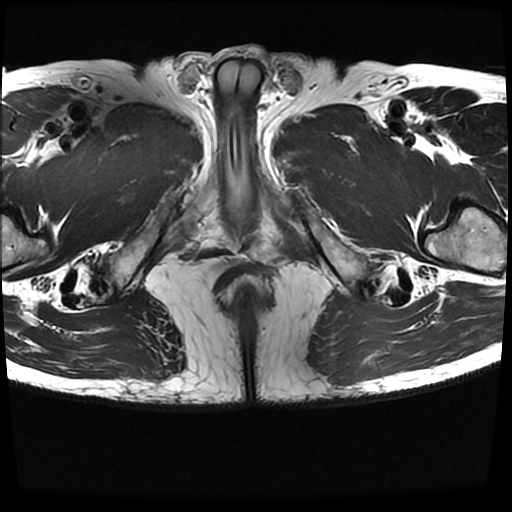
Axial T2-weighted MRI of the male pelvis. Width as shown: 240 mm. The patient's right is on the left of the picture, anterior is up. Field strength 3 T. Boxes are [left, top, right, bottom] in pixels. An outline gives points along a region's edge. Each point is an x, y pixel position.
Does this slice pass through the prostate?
No. The slice lies below the apex of the gland.